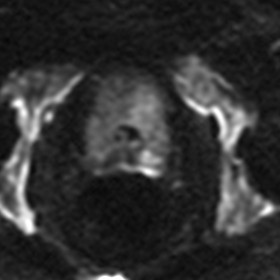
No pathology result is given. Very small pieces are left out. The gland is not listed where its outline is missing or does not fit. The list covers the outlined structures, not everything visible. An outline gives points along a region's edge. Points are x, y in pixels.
{"study": "DWI of the prostate at b = 1500 s/mm², axial slice", "prostate": "outline 126,55 145,56 167,81 172,141 177,148 177,187 165,195 148,195 128,178 86,178 82,172 83,108 108,66", "lesion": "left side of the gland, in 2 parts on this slice; outline 141,82 152,86 162,98 162,113 152,126 129,122 132,98; outline 143,143 152,143 167,156 167,175 161,183 143,180 137,162 138,146; markedly hyperintense to the adjacent tissue"}